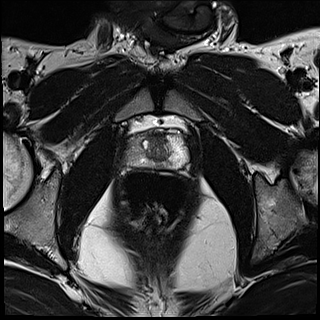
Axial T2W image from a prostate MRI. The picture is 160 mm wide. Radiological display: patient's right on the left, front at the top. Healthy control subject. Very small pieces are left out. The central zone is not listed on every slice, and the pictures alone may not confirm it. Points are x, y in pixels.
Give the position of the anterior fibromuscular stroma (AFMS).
(158, 133).
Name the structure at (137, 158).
The peripheral zone.
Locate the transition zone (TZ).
(157, 146).